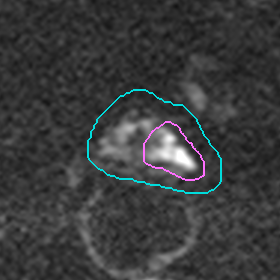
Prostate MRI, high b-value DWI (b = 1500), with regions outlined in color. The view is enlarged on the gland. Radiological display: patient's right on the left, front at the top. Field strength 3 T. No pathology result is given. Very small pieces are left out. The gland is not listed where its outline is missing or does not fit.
Cyan: the prostate gland. Magenta: a lesion in the left side of the gland.
The lesion is markedly hyperintense to the adjacent prostate tissue.